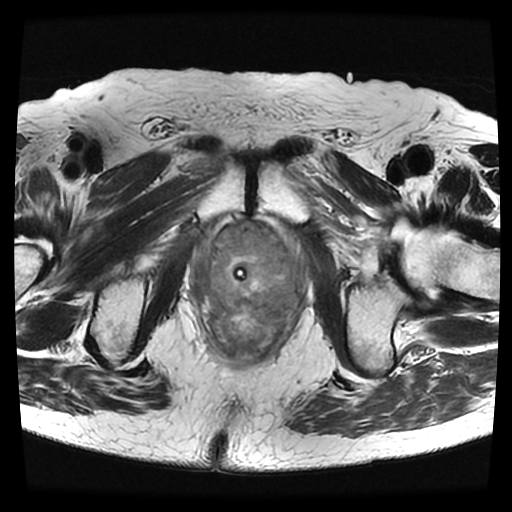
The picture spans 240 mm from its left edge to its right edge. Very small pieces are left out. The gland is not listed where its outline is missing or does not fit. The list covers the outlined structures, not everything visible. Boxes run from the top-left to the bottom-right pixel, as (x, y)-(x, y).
Prostate MRI, axial T2-weighted image. Prostate: box (201, 213)-(308, 329). The lesion is in the left side of the gland, crossing the midline, in 2 parts on this slice, at box (215, 218)-(288, 274); box (247, 282)-(299, 325). It takes up about 45% of the gland's cross-section. It is mildly hypointense to the adjacent prostate tissue. The gland measures 50 mm transverse by 54 mm anteroposterior on this slice.